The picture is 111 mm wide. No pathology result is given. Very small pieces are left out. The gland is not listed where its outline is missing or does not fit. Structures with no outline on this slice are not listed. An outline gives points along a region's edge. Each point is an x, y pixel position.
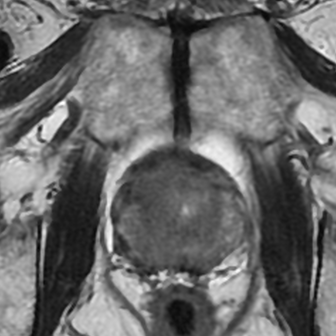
Findings: T2-weighted prostate MRI, transverse slice. This slice is at the mid-gland. Position of the prostate gland: outline 158,148 202,152 228,167 246,194 247,232 216,276 140,276 113,245 110,207 125,164. The periprostatic adipose tissue is at outline 177,119 210,120 239,137 252,166 260,222 253,219 249,200 226,168 194,150 159,149 140,154 127,164 107,221 100,228 101,180 114,150 129,134 143,126. It is outlined anterior to and on both sides of the prostate. In the midline the fat in front of the gland is 10 mm thick. Lesion 1 is in the right posterior gland, crossing the midline, at outline 150,220 190,228 197,258 186,270 147,271 126,256 118,234. Size on this slice: 26 x 16 mm. Lesion 2 is in the right anterior gland, at outline 148,159 170,163 172,186 155,205 129,209 126,181 136,165. It measures 19 x 14 mm. On this slice the prostate is 45 mm wide and 43 mm front to back.